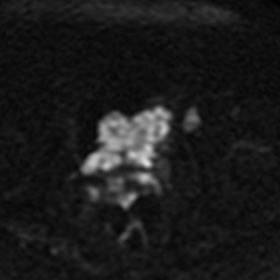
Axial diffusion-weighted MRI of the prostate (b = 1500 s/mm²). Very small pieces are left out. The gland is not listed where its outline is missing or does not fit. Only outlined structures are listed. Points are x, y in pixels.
The lesion is in the prostate region, across the midline, at (127, 140).